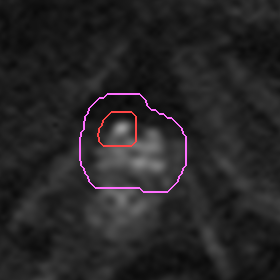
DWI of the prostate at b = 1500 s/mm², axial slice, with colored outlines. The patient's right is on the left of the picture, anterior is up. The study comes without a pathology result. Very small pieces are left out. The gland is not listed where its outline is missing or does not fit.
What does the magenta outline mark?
The prostate gland.
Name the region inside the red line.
A lesion in the right anterior gland.
Relative to the tissue around it, the lesion is hyperintense.